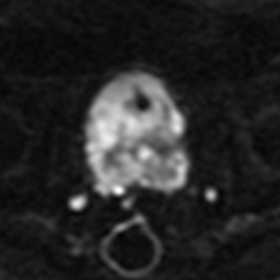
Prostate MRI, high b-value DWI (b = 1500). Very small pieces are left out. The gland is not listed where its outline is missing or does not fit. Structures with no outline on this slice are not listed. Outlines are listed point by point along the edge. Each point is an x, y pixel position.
Position of the prostate: outline 117,66 162,69 193,117 194,177 178,197 128,191 112,200 98,200 91,193 79,157 76,124 91,89 105,72. The lesion (right side of the gland): outline 109,83 136,86 134,120 125,143 142,155 151,180 98,194 82,131 85,118. It takes up about 40% of the gland's cross-section. It is hyperintense to the adjacent prostate tissue.